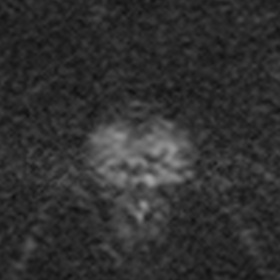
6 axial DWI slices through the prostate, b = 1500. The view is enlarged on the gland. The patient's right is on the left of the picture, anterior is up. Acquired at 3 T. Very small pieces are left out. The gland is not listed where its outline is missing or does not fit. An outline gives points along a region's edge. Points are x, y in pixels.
Picture 1. Prostate: outline (100, 123) (168, 123) (180, 129) (189, 138) (194, 173) (163, 190) (108, 187) (97, 179) (88, 161) (88, 133).
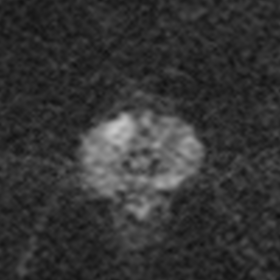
Picture 2. Position of the prostate: outline (114, 112) (155, 112) (188, 123) (209, 149) (203, 172) (173, 196) (92, 193) (80, 167) (83, 132) (95, 120). The lesion (right anterior gland): outline (111, 116) (135, 117) (139, 137) (123, 155) (100, 160) (87, 150) (87, 141).
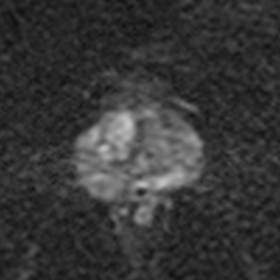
Picture 3. Position of the prostate: outline (113, 103) (171, 106) (205, 137) (206, 168) (192, 192) (123, 207) (97, 204) (85, 195) (74, 175) (74, 141) (89, 120). The lesion is in the right anterior gland, at outline (117, 109) (133, 110) (141, 126) (141, 142) (124, 159) (95, 162) (85, 151) (85, 134).
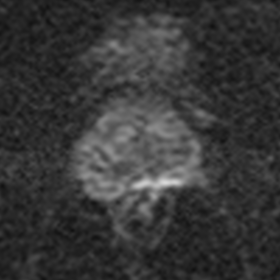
Picture 4. Prostate: outline (135, 89) (174, 100) (203, 135) (203, 177) (182, 190) (149, 190) (115, 201) (92, 201) (77, 195) (71, 188) (69, 172) (74, 135) (100, 104).
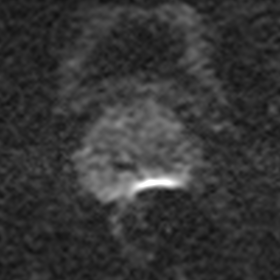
Picture 5. Position of the prostate: outline (128, 98) (157, 98) (172, 104) (197, 135) (203, 147) (203, 164) (185, 190) (118, 204) (95, 204) (74, 183) (74, 149) (97, 112).
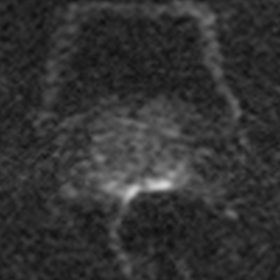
Picture 6. Prostate: outline (111, 109) (140, 109) (180, 121) (189, 138) (189, 175) (183, 187) (146, 199) (117, 199) (100, 190) (88, 166) (88, 133) (91, 124).
Summary: The lesion: right anterior gland, outlined on pictures 2 to 3, largest on picture 3; hyperintense to the adjacent tissue on picture 3.